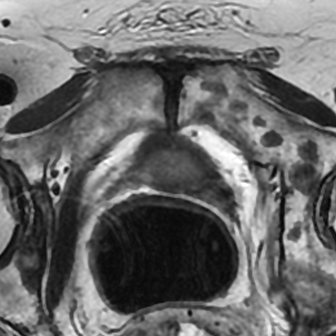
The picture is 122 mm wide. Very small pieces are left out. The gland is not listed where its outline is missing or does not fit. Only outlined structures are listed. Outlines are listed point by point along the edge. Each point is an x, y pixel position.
Axial T2W image from a prostate MRI. Prostate gland: outline 162,133 190,137 212,154 235,191 235,222 200,199 167,190 116,191 142,141. Periprostatic adipose tissue, in 2 parts: outline 131,133 141,133 143,139 130,170 97,200 85,204 85,185 98,159 114,142; outline 185,124 215,128 255,161 259,170 257,203 259,226 254,240 248,237 233,188 207,149 199,142 181,134 181,128. It lies on both sides of the gland. Fat-to-gland area ratio on this slice: about 0.9. The lesion is in the left side of the gland, at outline 178,141 186,141 200,147 212,160 228,185 228,195 234,206 234,213 226,212 222,206 203,195 183,193 172,185 174,177 193,176 197,171 193,162 181,151 174,148. It measures 33 x 17 mm. It occupies about 35% of the gland on this slice. It is hypointense to the adjacent prostate tissue. The gland measures 44 mm transverse by 32 mm anteroposterior on this slice.